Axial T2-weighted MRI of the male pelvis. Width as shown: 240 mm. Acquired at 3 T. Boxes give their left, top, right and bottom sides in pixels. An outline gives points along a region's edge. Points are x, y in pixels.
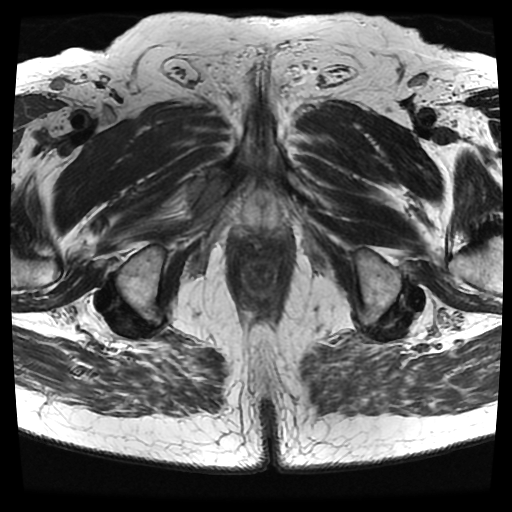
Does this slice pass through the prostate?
No. The slice lies below the apex of the gland.